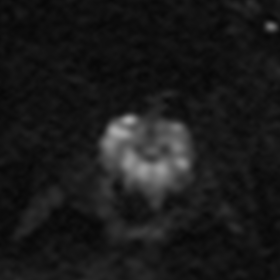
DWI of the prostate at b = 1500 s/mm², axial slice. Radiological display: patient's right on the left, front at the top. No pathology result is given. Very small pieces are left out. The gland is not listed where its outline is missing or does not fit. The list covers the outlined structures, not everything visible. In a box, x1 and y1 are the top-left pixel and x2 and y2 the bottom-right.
- Prostate gland: box x1=93 y1=107 x2=206 y2=212.
- The lesion (gland on both sides of the midline): box x1=117 y1=137 x2=192 y2=192. It takes up about 35% of the gland's cross-section. It is hyperintense to the adjacent prostate tissue.